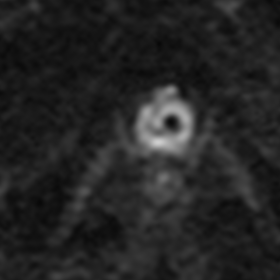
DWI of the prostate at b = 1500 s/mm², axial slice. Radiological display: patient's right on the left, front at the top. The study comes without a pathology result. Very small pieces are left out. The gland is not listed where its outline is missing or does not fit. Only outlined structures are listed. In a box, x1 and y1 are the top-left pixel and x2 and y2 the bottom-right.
Findings: The prostate gland is at box x1=115 y1=63 x2=203 y2=171. The lesion is in the gland on both sides of the midline, at box x1=133 y1=77 x2=182 y2=161. It occupies about 35% of the gland on this slice. It is markedly hyperintense to the adjacent prostate tissue.